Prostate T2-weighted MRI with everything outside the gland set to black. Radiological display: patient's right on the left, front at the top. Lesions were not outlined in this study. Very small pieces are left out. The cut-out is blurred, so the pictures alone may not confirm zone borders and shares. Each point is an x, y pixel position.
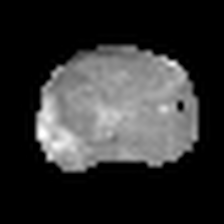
Picture 1. The peripheral zone (PZ) is at (70, 153).
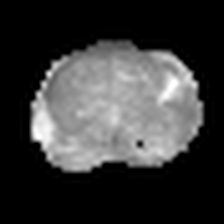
Picture 2. Position of the peripheral zone (PZ): (66, 152).
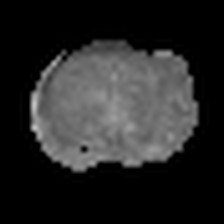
Picture 3. Position of the peripheral zone (PZ): (181, 117).
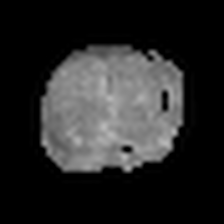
Picture 4. Position of the peripheral zone (PZ): (161, 144).
Summary: About 65% of the outlined gland is central gland. The peripheral zone accounts for about 35% of the outlined gland volume.